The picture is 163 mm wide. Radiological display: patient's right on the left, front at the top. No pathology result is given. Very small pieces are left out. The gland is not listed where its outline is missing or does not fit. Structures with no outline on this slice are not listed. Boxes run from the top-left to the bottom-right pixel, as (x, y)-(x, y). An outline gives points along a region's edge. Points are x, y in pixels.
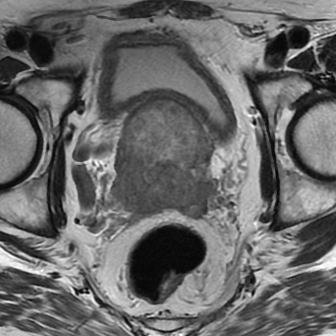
Axial T2-weighted MRI of the prostate. The slice passes through the prostate at the base. The prostate is at box (114, 97)-(216, 219). The periprostatic adipose tissue appears in 2 pieces: outline (126, 114) (114, 186) (114, 196) (122, 206) (126, 225) (117, 239) (102, 245) (93, 224) (94, 193) (81, 155) (81, 142) (85, 129) (98, 120) (112, 120); outline (234, 128) (246, 131) (248, 147) (241, 165) (241, 188) (234, 202) (236, 239) (225, 240) (208, 221) (206, 207) (221, 188) (212, 166) (213, 149) (225, 141). It lies posterior to and on both sides of the gland. Fat-to-gland area ratio on this slice: about 0.7. The lesion (prostate region, across the midline): box (117, 157)-(210, 213). It measures 46 x 25 mm. It takes up about 40% of the gland's cross-section. Relative to the tissue around it, it is mildly hypointense. On this slice the prostate is 50 mm wide and 59 mm front to back.